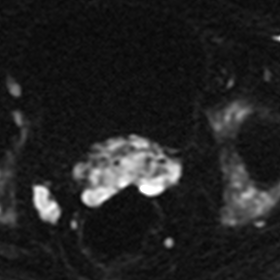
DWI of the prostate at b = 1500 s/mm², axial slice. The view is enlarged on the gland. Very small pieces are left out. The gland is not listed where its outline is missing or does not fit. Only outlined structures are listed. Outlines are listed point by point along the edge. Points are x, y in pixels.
{"prostate gland": "outline (111, 126) (154, 128) (174, 137) (189, 150) (189, 178) (184, 188) (170, 202) (157, 208) (137, 208) (133, 204) (122, 204) (99, 215) (79, 213) (75, 187) (72, 184) (75, 153) (85, 139)", "lesion": "gland on both sides of the midline; outline (124, 139) (151, 139) (171, 146) (183, 157) (182, 175) (164, 197) (142, 197) (132, 189) (105, 206) (83, 208) (85, 185) (79, 176) (79, 164) (83, 156) (95, 146); about 65% of the gland's cross-section"}